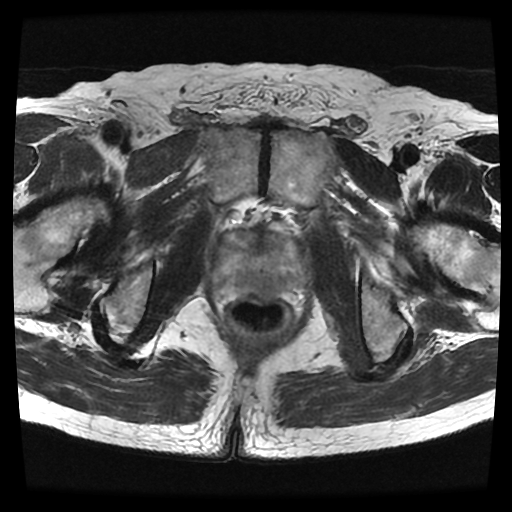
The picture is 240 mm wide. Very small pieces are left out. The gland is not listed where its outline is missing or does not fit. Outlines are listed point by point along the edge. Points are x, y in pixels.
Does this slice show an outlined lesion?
Yes, one.
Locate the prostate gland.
Outline (233, 224) (267, 224) (293, 232) (306, 252) (307, 296) (288, 296) (267, 305) (238, 301) (213, 305) (211, 242) (220, 229).
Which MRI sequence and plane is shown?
Axial T2-weighted MRI of the prostate.
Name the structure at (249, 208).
The periprostatic fat.
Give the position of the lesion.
Outline (237, 267) (274, 273) (299, 268) (304, 289) (270, 299) (220, 296) (215, 289) (217, 276).
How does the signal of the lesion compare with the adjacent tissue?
Mildly hypointense.
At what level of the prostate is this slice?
Mid-gland.